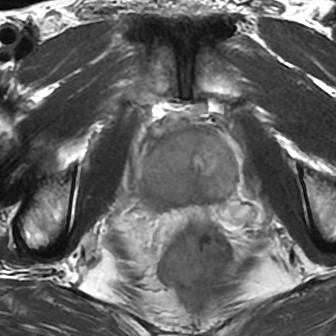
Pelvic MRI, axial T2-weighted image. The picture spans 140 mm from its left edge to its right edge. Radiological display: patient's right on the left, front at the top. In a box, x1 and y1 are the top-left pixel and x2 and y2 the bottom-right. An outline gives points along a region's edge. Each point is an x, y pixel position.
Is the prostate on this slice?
Yes.
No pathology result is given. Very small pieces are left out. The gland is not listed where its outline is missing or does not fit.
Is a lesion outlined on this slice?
Yes, one.
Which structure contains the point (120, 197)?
The periprostatic adipose tissue.
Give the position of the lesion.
Outline 172,131 177,131 177,137 187,149 191,171 207,204 164,209 143,194 149,154 155,143.
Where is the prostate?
Outline 167,114 206,123 230,143 241,163 240,190 224,207 157,213 139,198 135,159 148,132.
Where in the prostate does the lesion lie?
In the right side of the gland, crossing the midline.